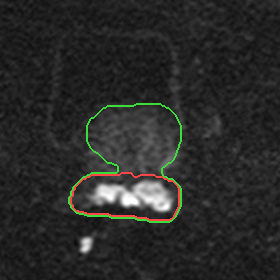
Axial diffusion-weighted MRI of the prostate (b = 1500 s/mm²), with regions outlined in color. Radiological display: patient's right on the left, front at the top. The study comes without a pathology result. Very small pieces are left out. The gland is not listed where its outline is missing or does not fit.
- Green: the prostate gland.
- Red: a lesion in the prostate region, across the midline.
The lesion is markedly hyperintense to the adjacent prostate tissue.